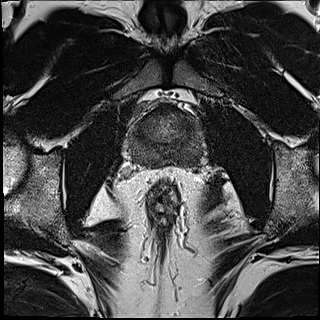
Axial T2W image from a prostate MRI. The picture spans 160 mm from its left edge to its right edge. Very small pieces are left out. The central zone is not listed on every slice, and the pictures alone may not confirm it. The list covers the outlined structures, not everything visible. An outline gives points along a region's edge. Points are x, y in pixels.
- The peripheral zone (PZ) lies on both sides: on the right at outline 146,113 149,113 149,118 142,125 142,133 150,143 161,150 161,155 155,164 138,164 128,150 129,132 135,123; on the left at outline 186,115 194,120 201,136 201,157 195,164 189,164 181,155 175,153 175,147 184,142 192,134 193,128 188,123.
- Position of the transition zone: outline 154,111 182,116 192,126 191,136 169,148 152,145 142,127.
- Position of the anterior fibromuscular stroma: outline 160,106 172,106 183,113 169,113 168,112 153,112 149,113.
- The gland measures 36 mm transverse by 30 mm anteroposterior on this slice.